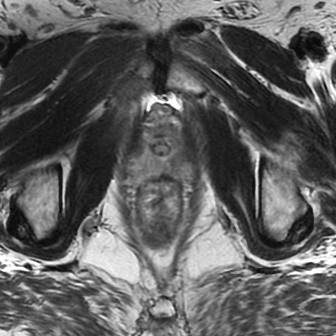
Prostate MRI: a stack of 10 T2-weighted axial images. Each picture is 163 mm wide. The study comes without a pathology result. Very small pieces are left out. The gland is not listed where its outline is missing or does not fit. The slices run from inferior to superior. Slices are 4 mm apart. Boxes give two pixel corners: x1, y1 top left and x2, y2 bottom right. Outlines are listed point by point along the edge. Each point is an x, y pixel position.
Picture 1, apex. Prostate: box x1=117 y1=102 x2=199 y2=187.
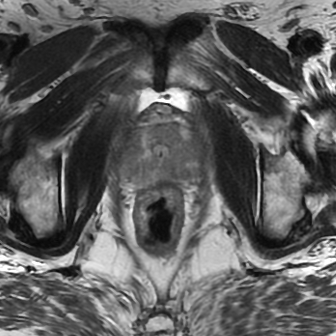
Picture 2, apex. Prostate: box x1=117 y1=106 x2=207 y2=194. The lesion is in the gland on both sides of the midline, at box x1=123 y1=119 x2=204 y2=186.
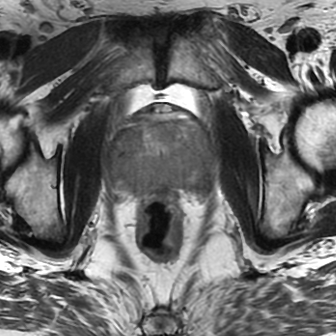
Picture 3, apex. The prostate is at box x1=104 y1=116 x2=217 y2=201. The lesion (gland on both sides of the midline): box x1=112 y1=122 x2=214 y2=197.
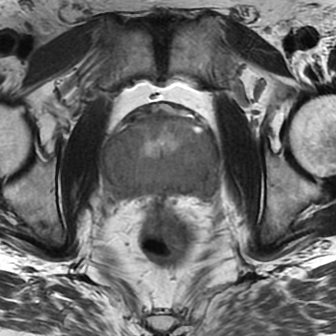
Picture 4, mid-gland. Prostate: box x1=102 y1=116 x2=221 y2=199. The lesion is in the gland on both sides of the midline, at box x1=107 y1=119 x2=215 y2=194.
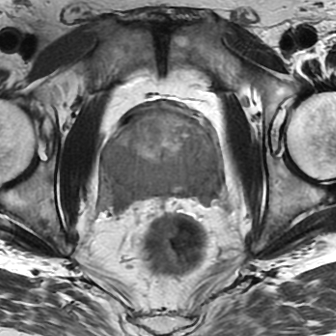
Picture 5, mid-gland. Prostate: box x1=97 y1=99 x2=224 y2=209. The lesion lies in the posterior gland on both sides of the midline: box x1=104 y1=134 x2=219 y2=201.
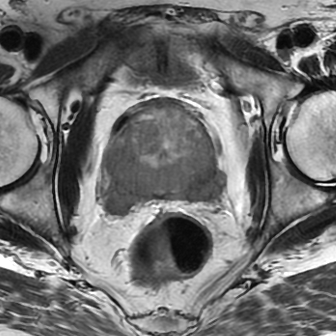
Picture 6, mid-gland. Position of the prostate: box x1=105 y1=103 x2=221 y2=215. The lesion is in the gland on both sides of the midline, at box x1=111 y1=123 x2=216 y2=210.
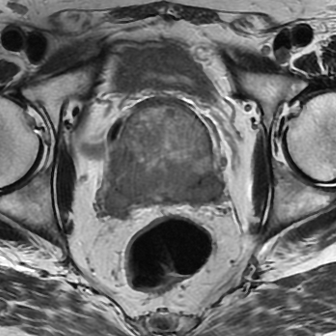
Picture 7, mid-gland. Prostate: box x1=98 y1=96 x2=223 y2=221. The lesion is in the posterior gland on both sides of the midline, at outline 117,148 128,149 146,165 163,162 207,178 219,196 213,200 131,200 121,216 110,215 105,191 109,160.
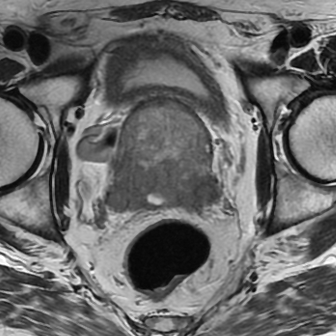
Picture 8, base. The prostate is at box x1=108 y1=100 x2=219 y2=215. The lesion is in the prostate region, across the midline, at box x1=112 y1=154 x2=213 y2=211.
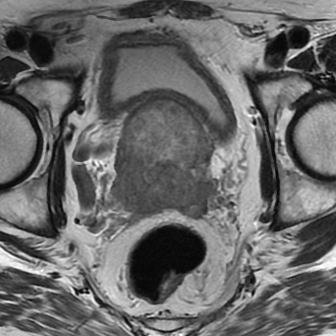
Picture 9, base. The prostate is at box x1=114 y1=97 x2=216 y2=219. The lesion (prostate region, across the midline): box x1=117 y1=157 x2=210 y2=213.
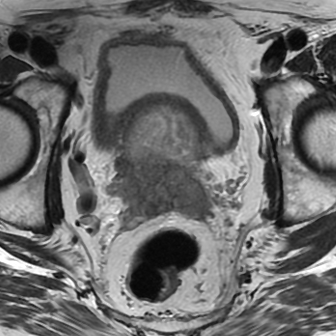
Picture 10. The lesion is in the prostate region, across the midline, at box x1=104 y1=152 x2=214 y2=224.
The gland measures 61 x 53 x 40 mm (transverse x anteroposterior x craniocaudal), with an outlined volume of about 78 mL. The lesion is in the gland on both sides of the midline, on pictures 2 to 10, about 42 mL. Outlined periprostatic adipose tissue: about 52 mL, or 0.7 times the gland's volume.